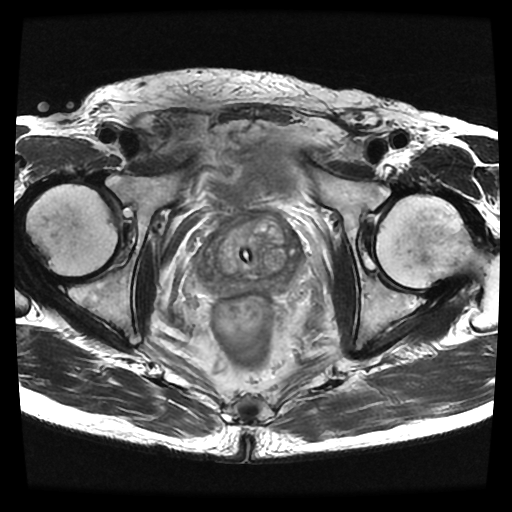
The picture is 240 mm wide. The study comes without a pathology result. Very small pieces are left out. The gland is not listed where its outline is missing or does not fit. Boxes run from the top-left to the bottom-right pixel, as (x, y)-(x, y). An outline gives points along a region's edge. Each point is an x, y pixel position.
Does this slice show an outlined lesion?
Yes, one.
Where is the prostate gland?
Box (202, 213)-(304, 298).
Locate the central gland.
Box (215, 218)-(287, 282).
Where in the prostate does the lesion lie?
In the left central gland.
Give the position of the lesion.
Box (260, 251)-(283, 272).
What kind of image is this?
Axial T2-weighted MRI of the prostate.
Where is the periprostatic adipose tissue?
Outline (195, 173) (225, 201) (228, 214) (207, 231) (200, 248) (196, 274) (202, 296) (156, 315) (155, 258) (161, 232) (181, 188); outline (298, 171) (306, 172) (315, 182) (333, 235) (335, 288) (329, 295) (323, 293) (320, 281) (306, 255) (301, 227) (289, 215) (270, 205) (271, 200) (290, 188).